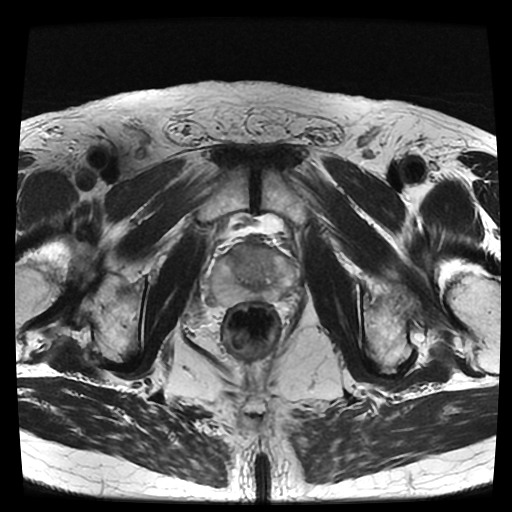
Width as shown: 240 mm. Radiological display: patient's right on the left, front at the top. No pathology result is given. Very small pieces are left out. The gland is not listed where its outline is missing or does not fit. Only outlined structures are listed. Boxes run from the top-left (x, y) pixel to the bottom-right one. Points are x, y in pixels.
T2-weighted prostate MRI, transverse slice. Prostate: box (210, 240) to (298, 306). The central gland is at (247, 270). The periprostatic fat is at (237, 225). It is outlined anterior to the prostate. Fat-to-gland area ratio on this slice: about 0.5. The lesion lies in the anterior gland on both sides of the midline: (263, 254). It measures 23 x 7 mm. The gland measures 41 mm transverse by 31 mm anteroposterior on this slice.